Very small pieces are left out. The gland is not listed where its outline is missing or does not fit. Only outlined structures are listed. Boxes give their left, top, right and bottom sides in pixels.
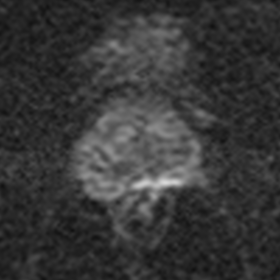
Axial diffusion-weighted MRI of the prostate (b = 1500 s/mm²). The prostate gland is at box left=69, top=89, right=206, bottom=201. This slice has no outlined lesion.